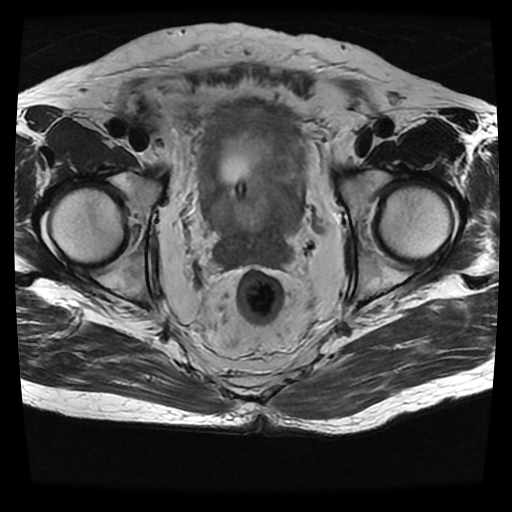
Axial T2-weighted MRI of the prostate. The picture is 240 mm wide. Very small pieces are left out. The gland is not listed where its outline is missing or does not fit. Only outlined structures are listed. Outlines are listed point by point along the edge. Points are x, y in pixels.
The lesion (prostate region, across the midline): outline (267, 226) (283, 231) (286, 242) (297, 252) (294, 263) (287, 266) (251, 264) (235, 269) (221, 269) (214, 264) (212, 247) (220, 239) (237, 232) (259, 233). It measures 40 x 20 mm.